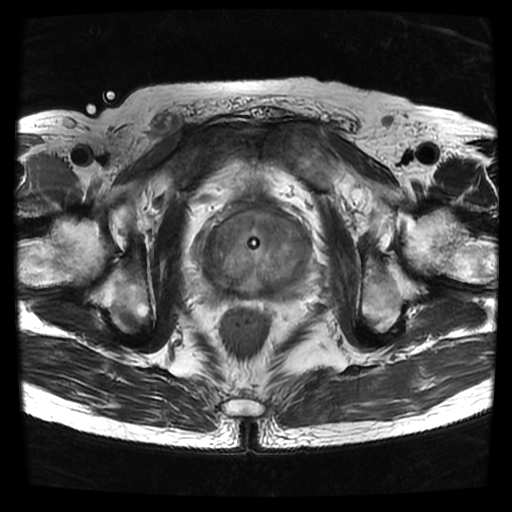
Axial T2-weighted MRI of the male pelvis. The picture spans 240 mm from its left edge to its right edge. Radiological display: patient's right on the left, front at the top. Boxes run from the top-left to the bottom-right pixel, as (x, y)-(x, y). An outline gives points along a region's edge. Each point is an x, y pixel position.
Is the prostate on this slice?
Yes.
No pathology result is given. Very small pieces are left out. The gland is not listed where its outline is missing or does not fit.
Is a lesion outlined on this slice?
Yes, one.
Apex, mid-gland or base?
Mid-gland.
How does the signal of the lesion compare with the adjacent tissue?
Hypointense.
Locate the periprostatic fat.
Outline (237, 156) (252, 166) (271, 165) (294, 176) (314, 196) (325, 224) (333, 299) (305, 290) (317, 259) (317, 241) (308, 222) (273, 201) (259, 195) (249, 195) (216, 210) (195, 237) (191, 247) (193, 270) (206, 298) (187, 303) (181, 285) (182, 230) (193, 190) (214, 168).
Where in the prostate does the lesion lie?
In the right posterior gland.
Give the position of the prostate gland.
Outline (248, 194) (260, 194) (302, 216) (317, 236) (316, 267) (292, 300) (224, 301) (205, 288) (192, 267) (190, 246) (209, 215).
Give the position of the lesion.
Outline (214, 243) (222, 243) (227, 247) (228, 258) (224, 274) (237, 279) (235, 288) (231, 291) (216, 288) (203, 269) (204, 251).